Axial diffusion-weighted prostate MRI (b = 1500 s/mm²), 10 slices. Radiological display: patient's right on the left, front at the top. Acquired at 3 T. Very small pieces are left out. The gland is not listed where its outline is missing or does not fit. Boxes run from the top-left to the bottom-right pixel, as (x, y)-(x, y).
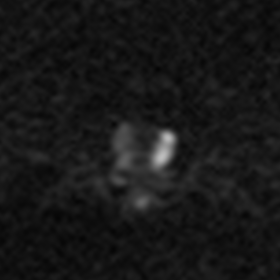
Picture 1. The prostate is at box (108, 115)-(189, 192). The lesion lies in the left side of the gland, crossing the midline: box (138, 126)-(175, 181).
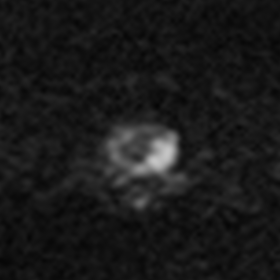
Picture 2. Prostate: box (101, 118)-(193, 185). The lesion is in the left side of the gland, crossing the midline, at box (130, 129)-(182, 177).
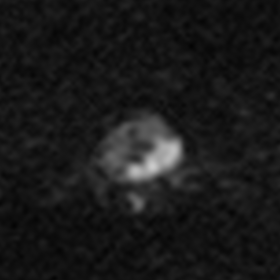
Picture 3. Prostate: box (86, 107)-(197, 192). The lesion lies in the left side of the gland, crossing the midline: box (119, 137)-(186, 181).
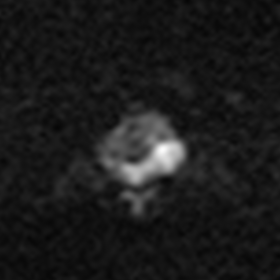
Picture 4. The prostate is at box (94, 104)-(204, 199). The lesion lies in the posterior gland on both sides of the midline: box (112, 137)-(193, 185).
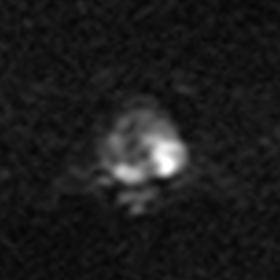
Picture 5. The prostate is at box (97, 89)-(197, 188). The lesion (left side of the gland): box (141, 122)-(186, 181).
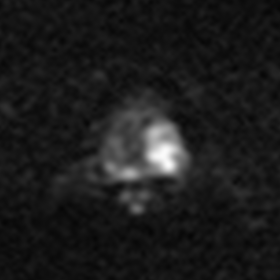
Picture 6. Position of the prostate: box (94, 93)-(197, 185). The lesion lies in the left side of the gland: box (138, 122)-(186, 177).
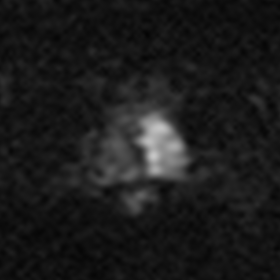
Picture 7. The prostate is at box (79, 93)-(200, 192). The lesion (left side of the gland): box (130, 107)-(189, 181).
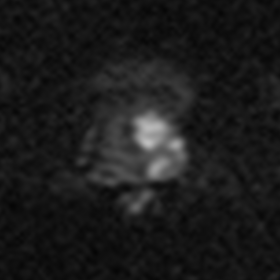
Picture 8. Prostate: box (79, 93)-(200, 196). The lesion is in the left side of the gland, crossing the midline, at box (127, 107)-(186, 181).
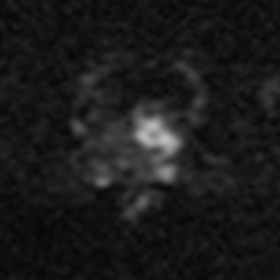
Picture 9. Prostate: box (75, 100)-(197, 192). The lesion lies in the left side of the gland: box (130, 111)-(182, 185).
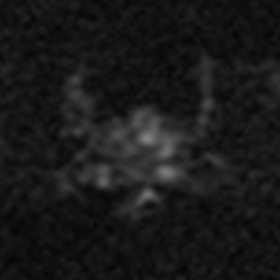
Picture 10. Position of the prostate: box (68, 100)-(208, 199). The lesion lies in the left side of the gland: box (127, 115)-(189, 185).
- The prostate has its largest area on picture 10.
- The lesion: left side of the gland, crossing the midline, outlined on pictures 1 to 10; markedly hyperintense to the adjacent tissue on picture 8.